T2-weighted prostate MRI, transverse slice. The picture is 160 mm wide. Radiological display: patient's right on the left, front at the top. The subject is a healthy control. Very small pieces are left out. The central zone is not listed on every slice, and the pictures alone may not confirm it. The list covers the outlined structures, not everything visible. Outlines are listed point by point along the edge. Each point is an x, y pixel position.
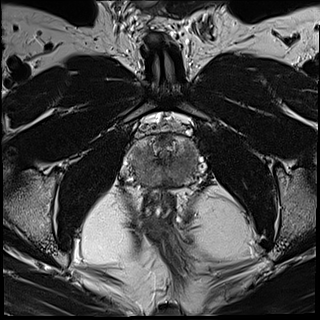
- The peripheral zone (PZ) lies on both sides: on the right at outline 147,136 154,137 151,150 155,161 165,167 165,178 157,186 143,184 131,164 131,151; on the left at outline 177,136 190,140 197,151 195,173 186,184 167,176 167,167 175,164 183,153 183,144.
- Transition zone: outline 159,139 176,139 181,142 181,154 172,165 159,164 154,159 152,142.
- The anterior fibromuscular stroma (AFMS) is at outline 162,134 175,136 173,138 155,138 154,137 154,135 161,135.
- The gland measures 33 mm transverse by 26 mm anteroposterior on this slice.